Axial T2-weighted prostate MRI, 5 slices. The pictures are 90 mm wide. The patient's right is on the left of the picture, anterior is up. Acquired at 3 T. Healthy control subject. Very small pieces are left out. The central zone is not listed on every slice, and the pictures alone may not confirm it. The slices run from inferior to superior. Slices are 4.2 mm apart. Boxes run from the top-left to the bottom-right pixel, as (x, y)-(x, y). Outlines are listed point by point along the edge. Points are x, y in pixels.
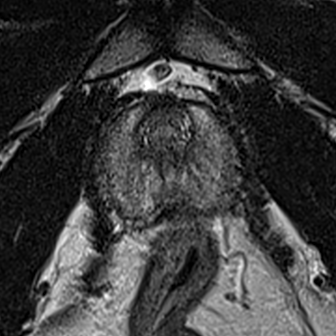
Picture 1. The peripheral zone (PZ) is at outline (189, 100) (217, 119) (241, 155) (237, 198) (224, 208) (202, 208) (180, 186) (166, 182) (153, 198) (150, 214) (123, 216) (110, 204) (101, 182) (105, 128) (136, 104) (144, 105) (145, 115) (134, 125) (138, 160) (147, 169) (174, 169) (187, 163) (203, 144) (202, 126) (190, 112).
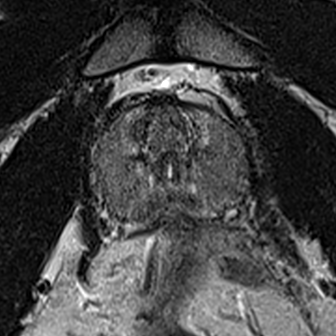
Picture 2. Position of the peripheral zone (PZ): outline (139, 108) (142, 118) (136, 124) (137, 157) (161, 183) (185, 182) (202, 162) (192, 112) (196, 109) (220, 117) (248, 150) (248, 180) (242, 199) (219, 212) (199, 212) (195, 201) (172, 193) (157, 204) (147, 221) (123, 221) (110, 215) (95, 183) (93, 149) (114, 122).
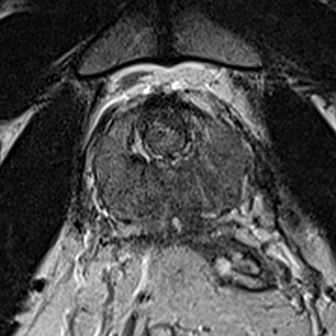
Picture 3. Peripheral zone (PZ): box (95, 112)-(254, 223).
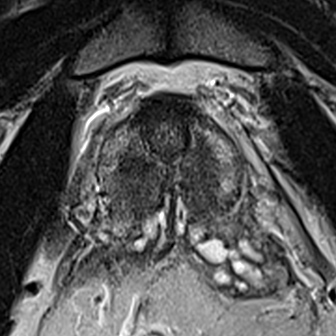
Picture 4. Peripheral zone (PZ): right part outline (126, 122) (136, 123) (136, 135) (121, 167) (123, 182) (136, 195) (164, 195) (164, 202) (144, 219) (123, 217) (106, 194) (101, 178) (105, 139) (117, 133); left part outline (212, 123) (218, 126) (239, 153) (243, 161) (244, 184) (239, 195) (227, 206) (214, 212) (202, 212) (189, 201) (187, 192) (210, 193) (222, 171) (222, 161) (215, 143) (202, 130) (202, 124).
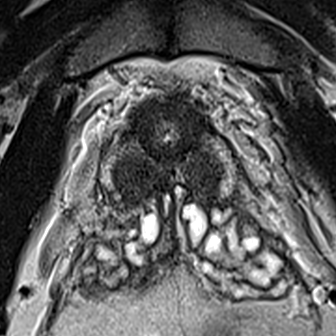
Picture 5. Peripheral zone (PZ): right part outline (118, 133) (127, 136) (129, 146) (110, 174) (112, 182) (121, 192) (121, 202) (114, 202) (103, 193) (99, 164) (110, 151); left part outline (215, 136) (230, 146) (237, 158) (237, 189) (226, 201) (220, 198) (220, 190) (226, 178) (226, 171) (218, 162) (216, 153) (203, 141) (204, 137).
- At its widest the gland measures about 43 mm transverse by 34 mm anteroposterior.
- The transition zone accounts for about 20% of the outlined gland volume.